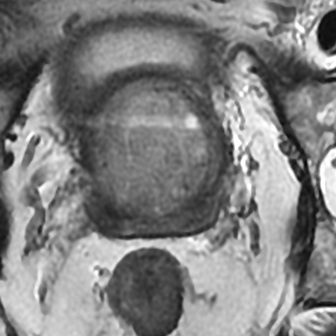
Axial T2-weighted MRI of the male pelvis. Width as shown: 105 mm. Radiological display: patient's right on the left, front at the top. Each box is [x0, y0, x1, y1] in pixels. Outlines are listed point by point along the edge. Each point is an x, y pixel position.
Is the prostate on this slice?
Yes.
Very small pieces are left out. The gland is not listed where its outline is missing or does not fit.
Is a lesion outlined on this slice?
No.
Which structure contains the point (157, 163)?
The prostate.